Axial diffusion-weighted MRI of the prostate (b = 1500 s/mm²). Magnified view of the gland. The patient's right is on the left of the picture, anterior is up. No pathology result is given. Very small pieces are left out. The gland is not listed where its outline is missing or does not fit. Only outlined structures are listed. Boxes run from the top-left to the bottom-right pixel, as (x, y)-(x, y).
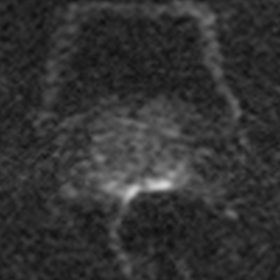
Prostate gland: box (88, 109)-(189, 199). No lesion is outlined on this slice.